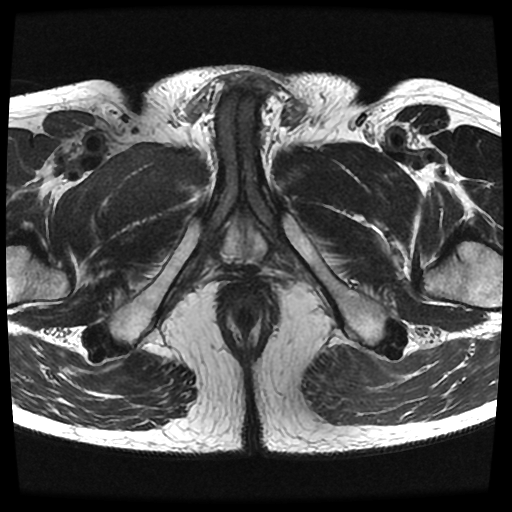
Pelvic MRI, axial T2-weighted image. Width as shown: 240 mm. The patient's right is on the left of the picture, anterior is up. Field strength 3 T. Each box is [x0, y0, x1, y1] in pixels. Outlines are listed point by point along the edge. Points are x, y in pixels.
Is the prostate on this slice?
This slice does not pass through the prostate. The slice is inferior to the prostate apex.